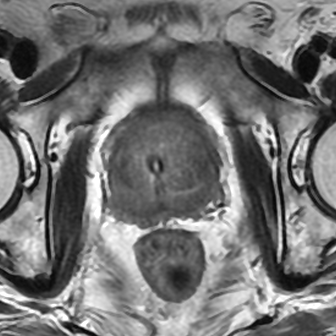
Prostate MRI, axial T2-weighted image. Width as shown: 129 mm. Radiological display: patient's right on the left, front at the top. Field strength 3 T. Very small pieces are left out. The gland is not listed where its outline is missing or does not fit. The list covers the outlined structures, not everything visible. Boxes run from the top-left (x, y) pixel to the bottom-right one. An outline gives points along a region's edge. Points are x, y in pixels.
Findings: Level: mid-gland. Prostate gland: box (98, 101) to (234, 236). Periprostatic adipose tissue: outline 144,75 157,86 168,85 181,78 199,79 221,101 242,156 248,195 252,202 251,214 242,229 230,226 221,218 230,199 234,180 232,158 224,141 185,103 148,101 130,110 110,131 101,154 98,179 98,191 107,217 105,232 95,244 83,244 79,239 78,214 85,152 94,112 110,90. It is outlined anterior to and on both sides of the prostate. Anterior midline fat thickness: 7 mm. Fat-to-gland area ratio on this slice: about 0.5. The lesion lies in the posterior gland on both sides of the midline, in 2 parts on this slice: box (106, 177) to (167, 231); box (171, 166) to (220, 222). It occupies about 25% of the gland on this slice. The gland measures 52 mm transverse by 52 mm anteroposterior on this slice.